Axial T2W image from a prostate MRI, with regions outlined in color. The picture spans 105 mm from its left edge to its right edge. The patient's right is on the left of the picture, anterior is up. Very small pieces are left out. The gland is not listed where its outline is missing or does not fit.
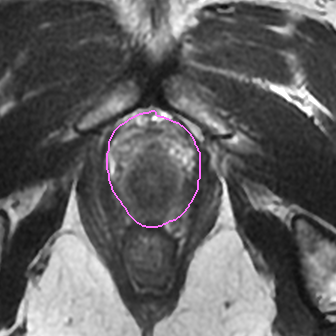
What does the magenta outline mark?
The prostate gland.
Level: apex.